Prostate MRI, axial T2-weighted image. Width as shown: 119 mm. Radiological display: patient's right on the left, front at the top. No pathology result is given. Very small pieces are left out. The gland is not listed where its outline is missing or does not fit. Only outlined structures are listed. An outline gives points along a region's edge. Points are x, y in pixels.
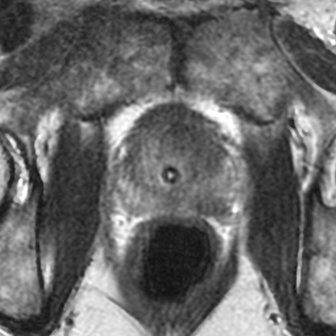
{"level": "mid-gland", "prostate": "outline (172, 100) (217, 123) (249, 159) (252, 185) (241, 226) (135, 217) (116, 201) (111, 164) (123, 135) (143, 112)", "periprostatic fat": "outline (149, 84) (156, 84) (166, 90) (171, 87) (192, 87) (210, 92) (220, 102) (236, 110) (242, 117) (245, 126) (245, 146) (240, 146) (208, 112) (184, 99) (165, 99) (147, 107) (130, 122) (115, 153) (109, 161) (105, 161) (103, 131) (107, 115) (126, 96); anterior to and on both sides of the gland; 4 mm thick in the anterior midline", "lesion": "left side of the gland, crossing the midline, in 2 parts on this slice; outline (178, 121) (203, 126) (226, 145) (230, 163) (220, 178) (195, 180) (183, 165) (162, 156) (160, 138); outline (206, 192) (228, 197) (233, 204) (232, 214) (223, 220) (210, 220) (197, 214) (196, 199); about 25% of the gland's cross-section; mildly hypointense to the adjacent tissue", "gland size": "50 x 45 mm (transverse x anteroposterior)"}